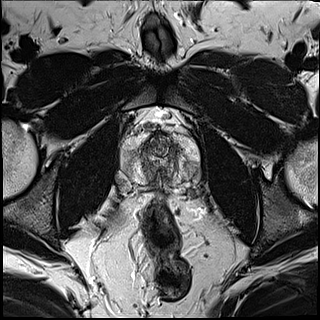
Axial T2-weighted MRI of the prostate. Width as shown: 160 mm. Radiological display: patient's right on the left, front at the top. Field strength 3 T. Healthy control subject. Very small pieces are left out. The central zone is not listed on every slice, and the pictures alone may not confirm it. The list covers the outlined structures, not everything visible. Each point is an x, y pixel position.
Peripheral zone: right part (130, 156); left part (190, 161). The transition zone is at (159, 153). Position of the central zone: (161, 176). Position of the anterior fibromuscular stroma: (156, 132). The gland measures 40 mm transverse by 27 mm anteroposterior on this slice. The transition zone makes up about 40% of the gland's cross-section. The peripheral zone is hyperintense to the transition zone.